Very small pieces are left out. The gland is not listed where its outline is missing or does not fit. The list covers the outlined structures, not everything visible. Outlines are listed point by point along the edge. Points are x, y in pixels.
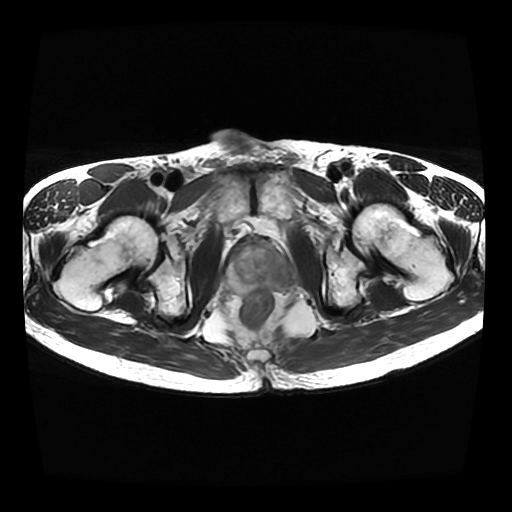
Prostate MRI, axial T2-weighted image. Level: mid-gland. Position of the prostate: outline 250,235 273,235 285,244 296,266 296,284 290,294 270,290 251,290 243,296 233,293 226,276 225,258 236,241. Position of the central gland: outline 248,243 260,243 273,251 271,265 257,281 243,281 234,270 234,257. Periprostatic fat: outline 245,214 268,214 279,218 288,228 290,243 272,235 246,236 237,241 222,259 224,227 229,221. It is outlined anterior to the prostate, on both sides of the midline, more on the right. Its area is about 0.4 times that of the gland on this slice. The lesion lies in the left peripheral zone: outline 275,250 280,250 292,266 293,284 289,287 277,287 269,278. Relative to the tissue around it, it is mildly hypointense. About 35% of the gland's area here is central gland.